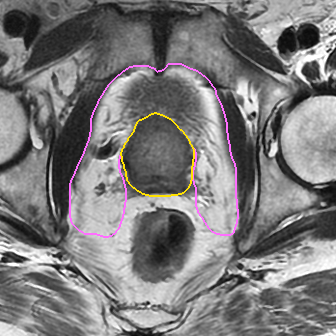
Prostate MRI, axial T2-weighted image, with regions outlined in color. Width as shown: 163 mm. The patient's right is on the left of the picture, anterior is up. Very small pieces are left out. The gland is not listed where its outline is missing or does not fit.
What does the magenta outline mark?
The periprostatic fat.
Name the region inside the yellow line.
The prostate.
The gland measures 35 mm transverse by 39 mm anteroposterior on this slice.